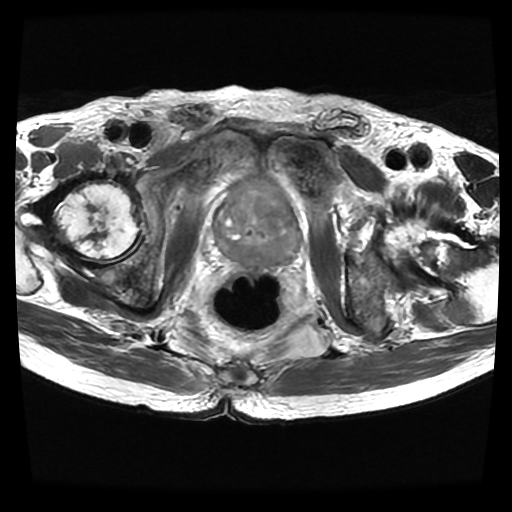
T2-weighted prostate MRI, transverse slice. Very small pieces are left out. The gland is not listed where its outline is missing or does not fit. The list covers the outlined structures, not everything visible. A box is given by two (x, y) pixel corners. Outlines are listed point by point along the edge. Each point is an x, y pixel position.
- Level: mid-gland.
- The prostate gland is at box (219, 181)-(298, 268).
- The periprostatic adipose tissue appears in 2 pieces: outline (244, 163) (257, 164) (258, 171) (234, 188) (219, 217) (221, 245) (229, 264) (221, 272) (203, 279) (195, 270) (193, 248) (211, 209) (212, 184) (222, 170); outline (273, 164) (278, 164) (294, 178) (309, 221) (310, 251) (308, 256) (304, 257) (296, 264) (296, 257) (303, 248) (303, 237) (298, 221) (282, 194) (269, 177) (270, 168). It is outlined anterior to and on both sides of the prostate.
- The lesion lies in the left side of the gland: outline (262, 190) (287, 221) (292, 238) (291, 249) (277, 263) (253, 262) (245, 258) (249, 247) (268, 237) (265, 224) (257, 212) (257, 199). It occupies about 35% of the gland on this slice. It is mildly hypointense to the adjacent prostate tissue.